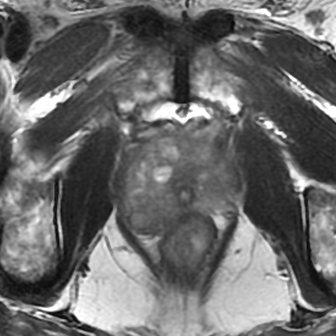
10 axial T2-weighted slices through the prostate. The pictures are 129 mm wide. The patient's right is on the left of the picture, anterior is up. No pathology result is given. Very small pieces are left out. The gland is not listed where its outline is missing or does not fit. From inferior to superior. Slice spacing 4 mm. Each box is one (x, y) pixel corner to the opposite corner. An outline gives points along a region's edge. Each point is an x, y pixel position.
Picture 1, apex. Periprostatic fat: box (141, 100) to (221, 124). The lesion lies in the right posterior gland: box (123, 182) to (188, 233).
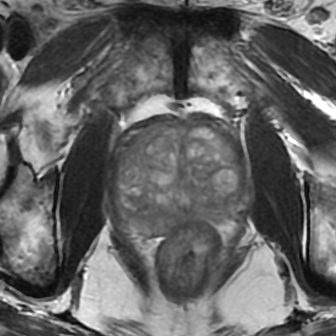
Picture 2, apex. The periprostatic fat is at outline 153,93 167,93 176,97 208,96 226,107 233,117 234,125 200,112 195,112 189,117 153,116 131,124 114,141 112,151 107,151 106,136 113,119. The lesion is in the right posterior gland, at box (124, 204) to (182, 236).
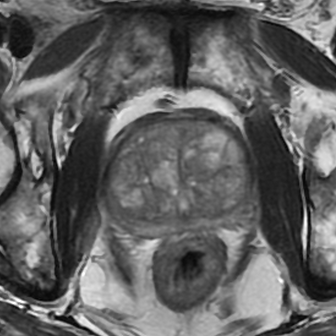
Picture 3, mid-gland. Position of the periprostatic fat: outline 153,84 167,84 183,90 213,88 223,91 243,112 245,124 209,106 182,106 139,118 122,128 102,148 107,121 134,94.
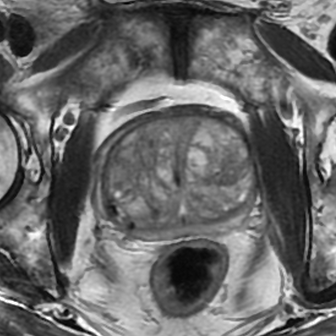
Picture 4, mid-gland. Periprostatic fat: outline 146,71 170,72 233,89 242,100 250,128 216,106 173,104 118,124 92,153 96,104 109,88.
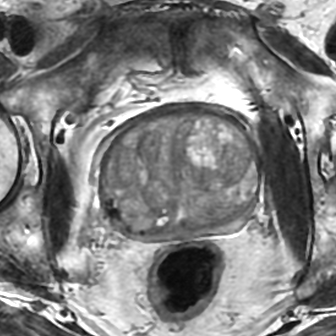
Picture 5. Periprostatic fat: outline 134,50 151,52 162,59 174,77 196,74 192,58 198,51 226,55 244,72 260,102 260,134 238,116 209,106 171,107 141,117 116,139 107,155 100,185 103,223 97,240 89,248 64,249 64,228 75,211 66,154 70,123 81,100 107,67.
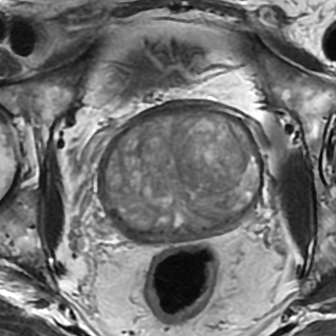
Picture 6. Position of the periprostatic fat: outline 216,52 236,53 250,62 258,94 286,126 287,170 280,196 281,217 271,222 260,217 265,198 266,152 249,124 229,107 187,101 131,121 103,146 95,168 97,195 112,227 128,238 110,244 84,241 69,216 63,152 97,70 111,66 129,93 157,93 185,80.
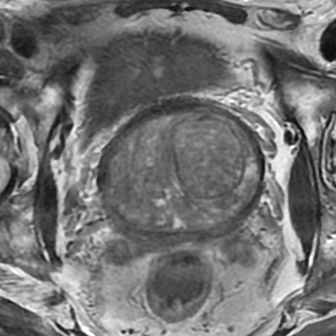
Picture 7. The prostate gland is at box (110, 110) to (261, 233).
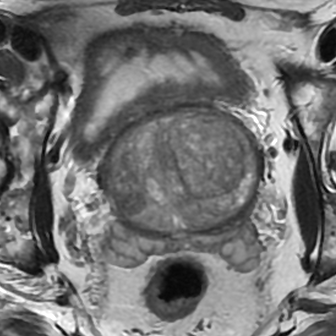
Picture 8, base. The prostate gland is at box (99, 104) to (265, 238).
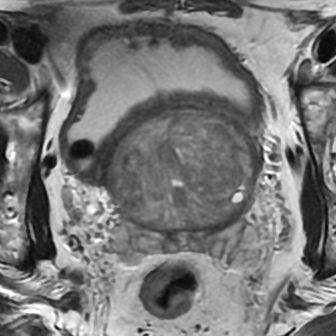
Picture 9, base. The prostate gland is at box (101, 104) to (263, 237).
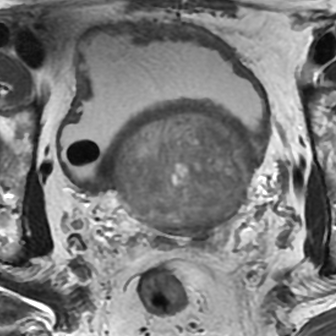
Picture 10, base. The prostate gland is at box (106, 109) to (258, 241).
- At its widest (picture 4) the gland measures 66 mm transverse by 52 mm anteroposterior.
- The lesion: right posterior gland, apex, outlined on pictures 1 to 2, largest on picture 1 (25 x 20 mm), about 2.3 mL.
- The outlined periprostatic fat has a volume of about 23 mL, 0.2 times that of the gland.